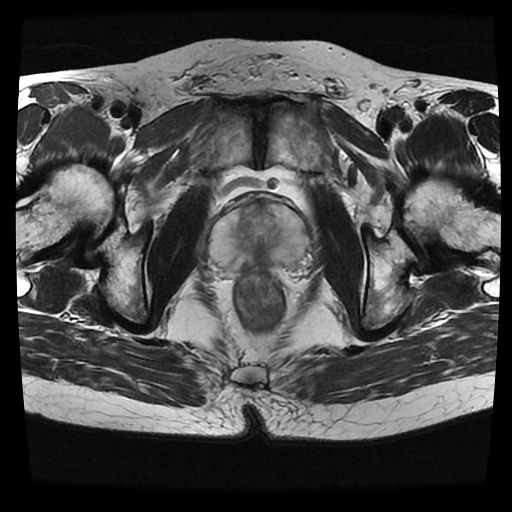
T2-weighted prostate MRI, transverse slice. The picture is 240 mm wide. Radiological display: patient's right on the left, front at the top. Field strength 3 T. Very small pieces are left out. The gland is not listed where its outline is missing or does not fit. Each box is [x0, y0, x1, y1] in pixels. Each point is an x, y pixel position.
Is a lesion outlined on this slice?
No.
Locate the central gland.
Box [237, 197, 282, 257].
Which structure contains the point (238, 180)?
The periprostatic fat.
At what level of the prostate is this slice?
Mid-gland.
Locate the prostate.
Box [205, 192, 311, 274].